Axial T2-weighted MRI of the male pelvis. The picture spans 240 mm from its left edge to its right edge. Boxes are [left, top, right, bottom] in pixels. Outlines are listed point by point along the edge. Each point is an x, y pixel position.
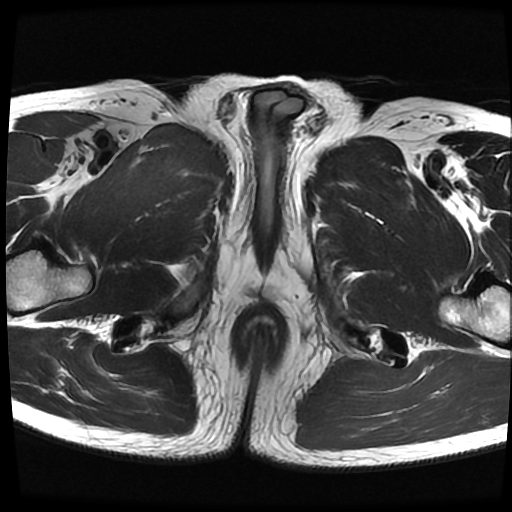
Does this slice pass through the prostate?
The prostate is not on this slice. The slice lies below the apex of the gland.